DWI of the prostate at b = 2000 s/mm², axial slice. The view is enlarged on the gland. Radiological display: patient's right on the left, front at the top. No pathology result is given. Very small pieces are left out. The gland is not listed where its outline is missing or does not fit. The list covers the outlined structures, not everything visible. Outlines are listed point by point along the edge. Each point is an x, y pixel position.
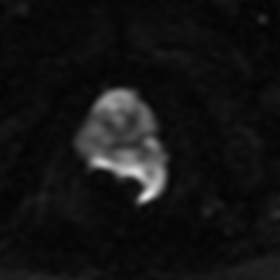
Prostate gland: outline 119,81 141,85 179,140 179,196 172,207 151,218 125,217 121,193 82,180 70,155 70,127 91,95. The lesion lies in the left posterior gland, crossing the midline: outline 144,132 161,133 172,147 172,189 154,207 133,207 128,202 130,185 88,173 84,157. It takes up about 40% of the gland's cross-section. Relative to the tissue around it, it is hyperintense.